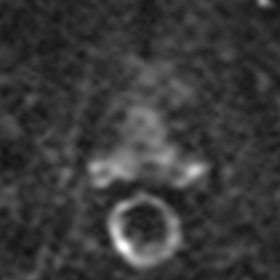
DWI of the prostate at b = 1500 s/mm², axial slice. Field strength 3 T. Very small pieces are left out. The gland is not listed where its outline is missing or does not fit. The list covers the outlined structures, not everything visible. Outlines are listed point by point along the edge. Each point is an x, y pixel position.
- The prostate is at outline (128, 96) (161, 96) (179, 133) (214, 156) (214, 175) (202, 191) (185, 200) (168, 188) (105, 192) (90, 200) (75, 194) (75, 165) (110, 130) (119, 102).
- No lesion is outlined on this slice.